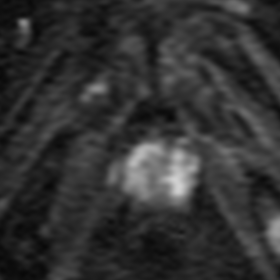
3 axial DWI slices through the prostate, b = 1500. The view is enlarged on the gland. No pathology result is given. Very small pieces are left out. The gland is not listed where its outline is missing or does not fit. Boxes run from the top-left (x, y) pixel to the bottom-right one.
Picture 1. Prostate: box (108, 130) to (212, 216). The lesion is in the left side of the gland, at box (162, 142) to (201, 209).
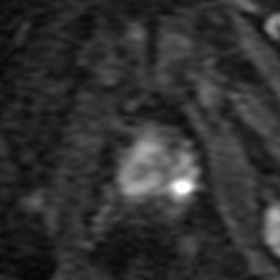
Picture 2. Position of the prostate: box (108, 112) to (219, 216). The lesion lies in the left posterior gland: box (162, 170) to (205, 202).
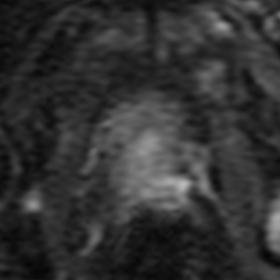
Picture 3. Position of the prostate: box (79, 80) to (215, 213).
- The gland's cross-section is largest on picture 3.
- The lesion is in the left side of the gland, on pictures 1 to 2, largest on picture 1; hyperintense to the adjacent tissue on picture 1.